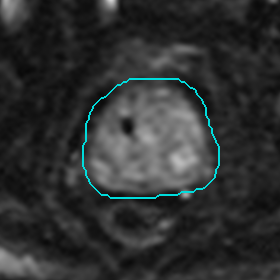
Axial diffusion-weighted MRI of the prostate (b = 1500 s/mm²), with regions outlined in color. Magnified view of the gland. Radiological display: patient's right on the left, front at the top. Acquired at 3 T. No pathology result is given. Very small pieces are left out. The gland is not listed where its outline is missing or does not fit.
{"cyan": "prostate gland"}